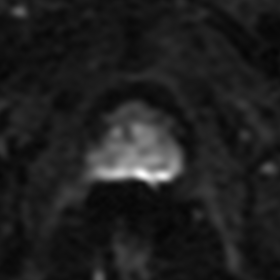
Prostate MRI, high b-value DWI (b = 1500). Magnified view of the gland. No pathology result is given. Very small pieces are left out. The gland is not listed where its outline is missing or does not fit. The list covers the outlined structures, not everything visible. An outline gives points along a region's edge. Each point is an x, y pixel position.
{"prostate gland": "outline (128, 91) (156, 92) (195, 121) (195, 178) (171, 196) (79, 187) (79, 149) (93, 134) (94, 112)", "lesion": "left posterior gland, crossing the midline; outline (139, 162) (149, 162) (156, 166) (173, 166) (175, 167) (175, 172) (171, 180) (168, 181) (156, 181) (152, 184) (133, 184) (131, 181) (131, 169); markedly hyperintense to the adjacent tissue"}